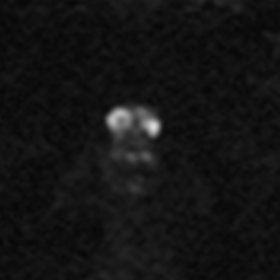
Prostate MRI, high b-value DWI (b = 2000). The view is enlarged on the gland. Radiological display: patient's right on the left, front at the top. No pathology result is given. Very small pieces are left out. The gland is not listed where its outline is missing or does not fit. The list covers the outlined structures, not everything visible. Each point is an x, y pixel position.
The lesion (prostate region, across the midline): (126, 116).